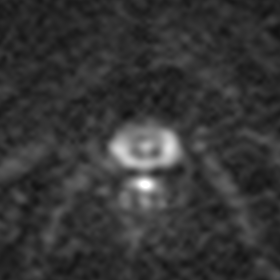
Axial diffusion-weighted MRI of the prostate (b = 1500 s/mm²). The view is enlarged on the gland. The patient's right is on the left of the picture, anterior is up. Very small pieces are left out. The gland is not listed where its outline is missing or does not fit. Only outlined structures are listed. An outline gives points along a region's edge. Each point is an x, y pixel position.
- Position of the prostate: outline (128, 108) (157, 108) (191, 121) (199, 131) (198, 174) (186, 180) (108, 179) (95, 162) (95, 125).
- No lesion is outlined on this slice.